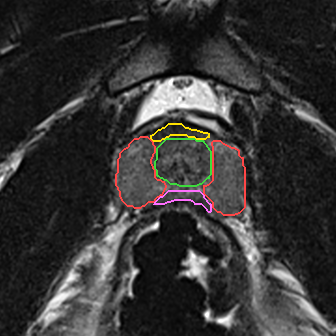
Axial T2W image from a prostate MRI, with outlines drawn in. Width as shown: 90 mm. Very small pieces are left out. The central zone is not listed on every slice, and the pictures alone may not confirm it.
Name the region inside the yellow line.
The anterior fibromuscular stroma (AFMS).
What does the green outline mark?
The transition zone.
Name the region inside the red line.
The peripheral zone.
The gland measures 35 mm transverse by 25 mm anteroposterior on this slice.